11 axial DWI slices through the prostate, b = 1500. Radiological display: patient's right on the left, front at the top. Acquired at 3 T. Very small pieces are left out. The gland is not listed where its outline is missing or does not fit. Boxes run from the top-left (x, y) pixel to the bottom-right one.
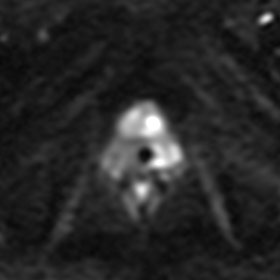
Picture 1. Position of the prostate gland: box (99, 87) to (199, 187). The lesion is in the gland on both sides of the midline, at box (115, 98) to (187, 174).
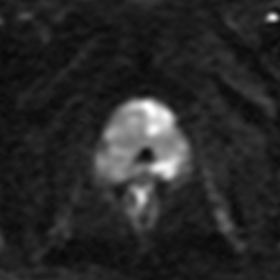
Picture 2. Position of the prostate gland: box (93, 90) to (199, 196). The lesion lies in the left side of the gland, crossing the midline, in 2 parts on this slice: box (131, 97) to (171, 134); box (140, 153) to (183, 181).
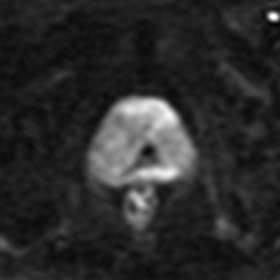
Picture 3. The prostate gland is at box (81, 90) to (202, 193). The lesion is in the gland on both sides of the midline, in 2 parts on this slice, at box (112, 97) to (174, 131); box (125, 162) to (183, 184).
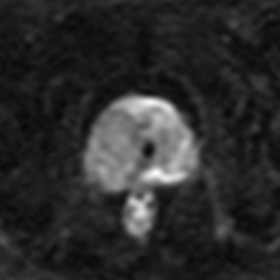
Picture 4. The prostate gland is at box (78, 87) to (208, 199). The lesion is in the gland on both sides of the midline, in 2 parts on this slice, at box (113, 94) to (171, 125); box (134, 162) to (193, 187).
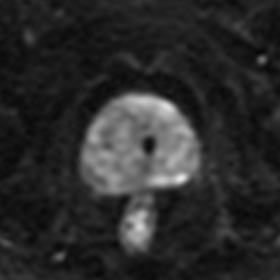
Picture 5. Prostate gland: box (75, 84) to (215, 196). The lesion is in the left side of the gland, crossing the midline, in 2 parts on this slice, at box (128, 94) to (165, 112); box (140, 162) to (183, 183).
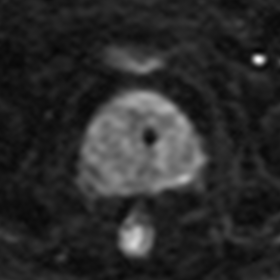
Picture 6. The prostate gland is at box (78, 84) to (205, 193).
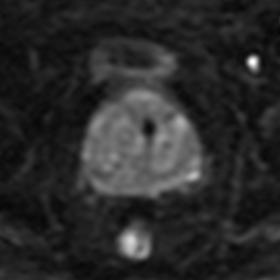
Picture 7. Position of the prostate gland: box (84, 84) to (211, 206).
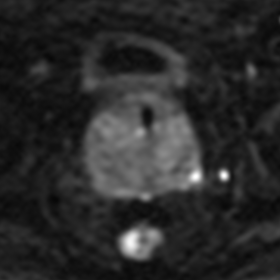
Picture 8. The prostate gland is at box (75, 87) to (208, 212).
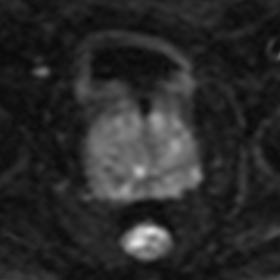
Picture 9. The prostate gland is at box (78, 94) to (208, 209).
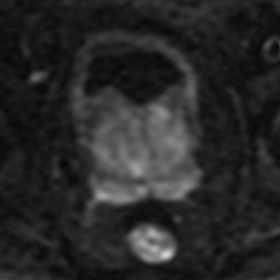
Picture 10. Prostate gland: box (87, 97) to (208, 206).
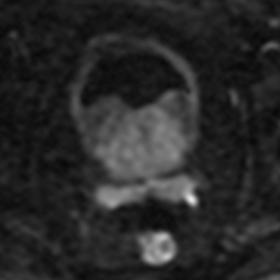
Picture 11. Prostate gland: box (87, 100) to (196, 187).
Summary: The lesion is in the left side of the gland, crossing the midline, on pictures 1 to 5, largest on picture 1; markedly hyperintense to the adjacent tissue on picture 1.